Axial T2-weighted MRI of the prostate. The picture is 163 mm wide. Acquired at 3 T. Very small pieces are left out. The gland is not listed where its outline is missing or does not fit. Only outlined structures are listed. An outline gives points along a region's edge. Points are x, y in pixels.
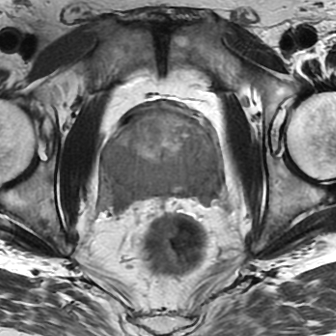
- The slice passes through the prostate at the mid-gland.
- The prostate is at outline 154,99 175,100 192,109 217,136 224,185 213,204 148,200 116,209 101,196 99,154 114,123 127,109.
- Position of the periprostatic fat: outline 182,63 192,64 205,72 226,106 230,150 234,163 239,169 241,187 249,204 250,221 246,238 239,231 221,145 214,127 194,105 179,98 158,96 124,108 108,128 94,171 97,190 94,230 89,242 83,248 73,249 74,205 93,155 96,121 103,101 131,68 141,66 151,74 162,77 166,71. It lies anterior to and on both sides of the gland.
- The lesion (posterior gland on both sides of the midline): outline 194,134 206,136 218,155 218,189 212,200 187,196 120,201 111,196 104,172 107,142 114,141 133,158 155,163. Size on this slice: 59 x 32 mm. It takes up about 50% of the gland's cross-section. It is mildly hypointense to the adjacent prostate tissue.
- The gland measures 61 mm transverse by 53 mm anteroposterior on this slice.